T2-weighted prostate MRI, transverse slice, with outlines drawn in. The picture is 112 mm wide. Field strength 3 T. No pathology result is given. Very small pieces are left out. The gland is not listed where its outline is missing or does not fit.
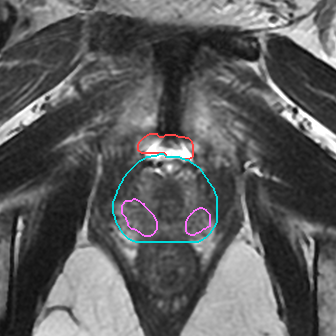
- Red: the periprostatic adipose tissue.
- Outlined in cyan: the prostate.
- Outlined in magenta: a lesion in the right posterior gland and a lesion in the left posterior gland.
This slice is at the apex. On this slice the prostate is 34 mm wide and 29 mm front to back.